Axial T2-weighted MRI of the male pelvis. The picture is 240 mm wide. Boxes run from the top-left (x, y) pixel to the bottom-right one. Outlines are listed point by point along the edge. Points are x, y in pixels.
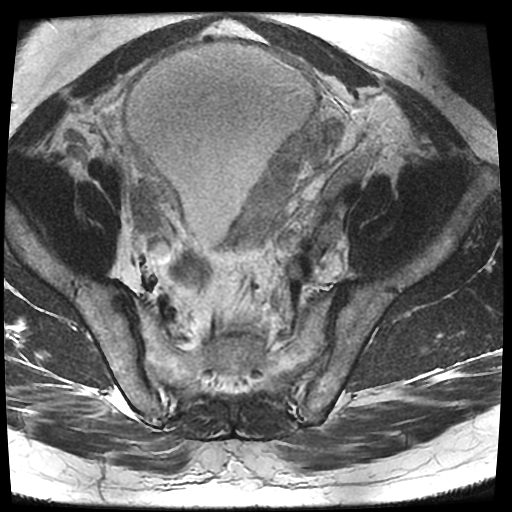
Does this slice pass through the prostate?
No. The slice is superior to the prostate base.